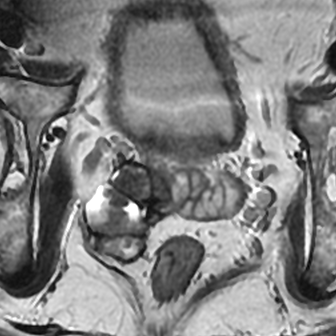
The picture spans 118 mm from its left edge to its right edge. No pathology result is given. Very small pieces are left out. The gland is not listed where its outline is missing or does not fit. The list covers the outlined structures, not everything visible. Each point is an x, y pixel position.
Axial T2W image from a prostate MRI. The lesion lies in the prostate region, right of the midline: (143, 187). It measures 28 x 18 mm.